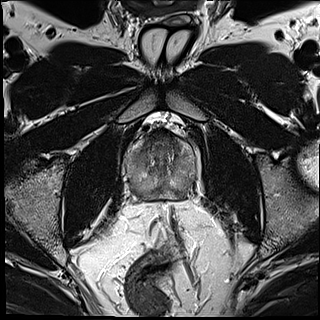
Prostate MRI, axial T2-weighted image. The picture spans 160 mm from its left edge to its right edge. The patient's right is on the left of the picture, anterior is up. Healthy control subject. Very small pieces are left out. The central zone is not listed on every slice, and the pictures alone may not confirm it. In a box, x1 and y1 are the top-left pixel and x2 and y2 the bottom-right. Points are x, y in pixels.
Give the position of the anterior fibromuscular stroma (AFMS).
Box x1=146 y1=134 x2=175 y2=140.
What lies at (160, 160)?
The transition zone.
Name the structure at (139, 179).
The peripheral zone (PZ).